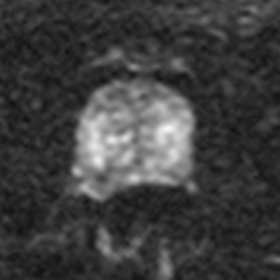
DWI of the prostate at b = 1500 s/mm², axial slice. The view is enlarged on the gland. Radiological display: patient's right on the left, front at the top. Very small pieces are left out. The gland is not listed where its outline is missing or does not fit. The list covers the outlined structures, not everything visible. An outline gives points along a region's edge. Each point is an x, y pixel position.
Position of the prostate: outline 109,74 146,74 167,81 199,104 205,116 205,163 189,188 98,198 75,184 75,123 88,88. Lesion 1 (left side of the gland): outline 152,115 187,116 181,162 166,171 147,142. It is hyperintense to the adjacent prostate tissue. Lesion 2 (right side of the gland): outline 89,121 111,127 111,168 102,177 87,169. Relative to the tissue around it, it is hyperintense.